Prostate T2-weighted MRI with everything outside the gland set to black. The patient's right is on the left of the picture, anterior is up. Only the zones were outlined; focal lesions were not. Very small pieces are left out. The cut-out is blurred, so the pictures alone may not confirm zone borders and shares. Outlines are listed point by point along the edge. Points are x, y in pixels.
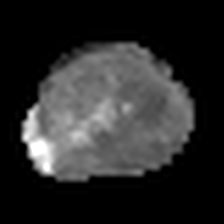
Picture 1. Position of the central gland: outline (91, 41) (137, 42) (172, 66) (167, 124) (142, 143) (82, 149) (38, 118) (38, 84) (49, 66).
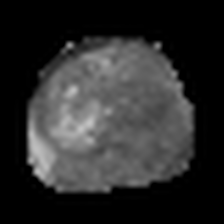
Picture 2. The central gland is at outline (86, 37) (141, 37) (171, 60) (183, 84) (183, 118) (161, 146) (74, 153) (34, 124) (27, 100) (40, 71).
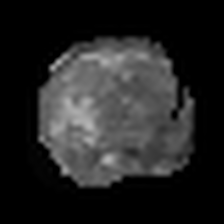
Picture 3. Position of the central gland: outline (97, 37) (147, 37) (166, 50) (178, 102) (159, 142) (82, 148) (62, 141) (38, 107) (50, 67) (74, 43).
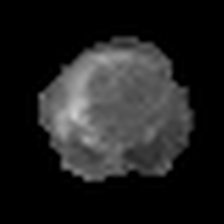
Picture 4. Central gland: outline (114, 36) (155, 43) (172, 60) (179, 88) (167, 141) (126, 155) (67, 142) (38, 107) (63, 64).
{"gland": "largest cross-section on picture 2", "central gland": "about 65% of the outlined gland", "peripheral zone": "about 35% of the outlined gland"}